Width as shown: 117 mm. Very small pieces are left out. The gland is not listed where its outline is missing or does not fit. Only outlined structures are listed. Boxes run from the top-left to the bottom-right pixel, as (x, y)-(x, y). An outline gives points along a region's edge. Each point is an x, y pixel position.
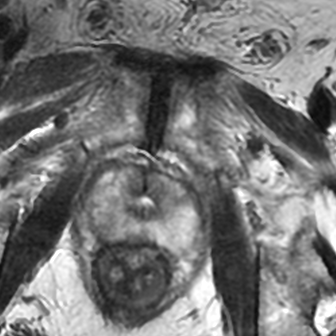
- Axial T2-weighted MRI of the prostate.
- Prostate gland: box (73, 153)-(209, 262).
- Position of the central gland: box (117, 162)-(179, 224).
- Position of the periprostatic adipose tissue: outline (120, 139) (129, 139) (159, 148) (179, 149) (193, 159) (195, 173) (170, 161) (161, 158) (148, 158) (138, 153) (121, 153) (107, 156) (106, 148). It is outlined anterior to the prostate. Anterior midline fat thickness: 4 mm. Its area is about 0.1 times that of the gland on this slice.
- The lesion lies in the left anterior central gland, crossing the midline: box (129, 169)-(162, 197). Size on this slice: 12 x 10 mm. Relative to the tissue around it, it is hypointense.
- The gland measures 47 mm transverse by 38 mm anteroposterior on this slice.
- About 30% of the gland's area here is central gland.